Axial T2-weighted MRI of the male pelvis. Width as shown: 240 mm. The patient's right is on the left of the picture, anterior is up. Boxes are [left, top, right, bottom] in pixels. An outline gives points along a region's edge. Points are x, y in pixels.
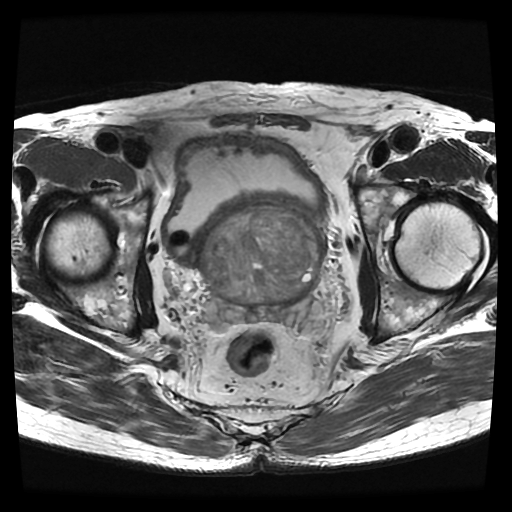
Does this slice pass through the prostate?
Yes.
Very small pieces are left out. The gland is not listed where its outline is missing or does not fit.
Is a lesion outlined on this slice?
No.
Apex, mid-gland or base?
Base.
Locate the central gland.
Outline 246,200 296,210 325,236 326,277 311,298 281,311 241,310 219,304 200,287 194,275 198,245 221,218.
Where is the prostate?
Outline 246,200 296,210 325,236 326,277 311,298 281,311 241,310 219,304 200,287 194,275 198,245 221,218.